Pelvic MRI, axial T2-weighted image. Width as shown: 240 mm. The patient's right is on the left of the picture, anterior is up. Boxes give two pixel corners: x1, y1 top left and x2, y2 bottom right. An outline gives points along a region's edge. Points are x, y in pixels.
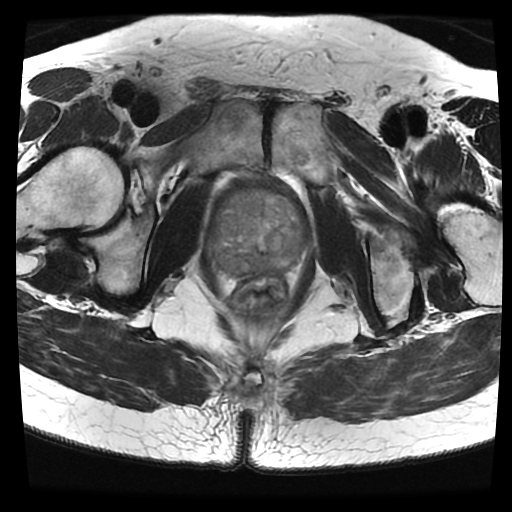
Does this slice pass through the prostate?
Yes.
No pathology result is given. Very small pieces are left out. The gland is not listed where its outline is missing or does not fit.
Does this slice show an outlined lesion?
Yes, one.
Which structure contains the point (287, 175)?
The periprostatic adipose tissue.
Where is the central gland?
Box x1=213 y1=188 x2=303 y2=265.
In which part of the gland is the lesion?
In the right posterior peripheral zone.
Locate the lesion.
Outline 210,241 221,245 235,259 255,269 255,272 251,275 231,275 227,273 213,259.
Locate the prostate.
Box x1=205 y1=177 x2=314 y2=284.